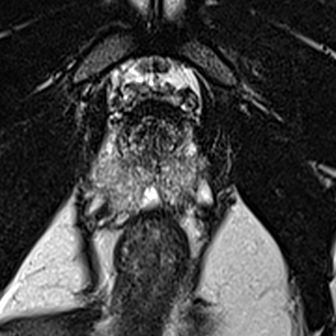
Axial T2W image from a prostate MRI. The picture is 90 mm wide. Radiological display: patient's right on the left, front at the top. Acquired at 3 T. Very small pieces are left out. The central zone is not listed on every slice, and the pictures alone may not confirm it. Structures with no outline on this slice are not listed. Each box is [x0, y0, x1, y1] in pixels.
Position of the peripheral zone: box [95, 123, 200, 211]. The transition zone (TZ) is at box [123, 116, 183, 166]. Position of the anterior fibromuscular stroma: box [127, 103, 183, 127]. The gland measures 28 mm transverse by 29 mm anteroposterior on this slice. About 30% of the gland's area here is transition zone. The peripheral zone is hyperintense to the transition zone.